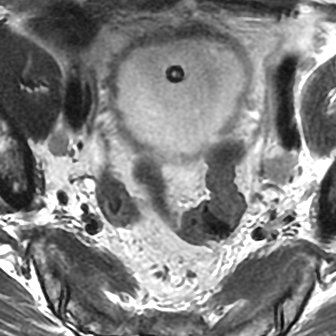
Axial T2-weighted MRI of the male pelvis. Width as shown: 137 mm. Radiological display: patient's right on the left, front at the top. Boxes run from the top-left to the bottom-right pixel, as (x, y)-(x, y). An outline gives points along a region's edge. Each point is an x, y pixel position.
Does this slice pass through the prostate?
This slice does not pass through the prostate. The slice lies above the base of the gland.